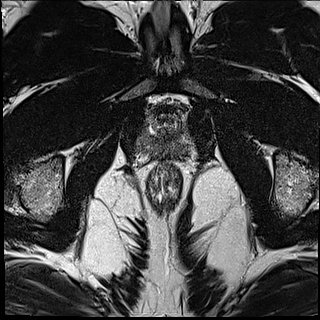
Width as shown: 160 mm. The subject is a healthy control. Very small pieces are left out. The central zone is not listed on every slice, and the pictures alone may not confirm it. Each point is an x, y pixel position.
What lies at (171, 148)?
The peripheral zone.
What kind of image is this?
Axial T2W image from a prostate MRI.